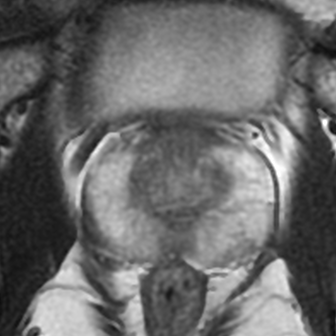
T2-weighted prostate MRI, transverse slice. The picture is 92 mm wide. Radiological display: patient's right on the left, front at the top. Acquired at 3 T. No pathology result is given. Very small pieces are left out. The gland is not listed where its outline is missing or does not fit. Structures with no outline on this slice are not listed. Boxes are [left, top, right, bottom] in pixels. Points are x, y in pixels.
The prostate is at box [79, 117, 277, 268]. The central gland is at (172, 181). This slice has no outlined lesion. The gland measures 54 mm transverse by 41 mm anteroposterior on this slice. The central gland makes up about 25% of the gland's cross-section.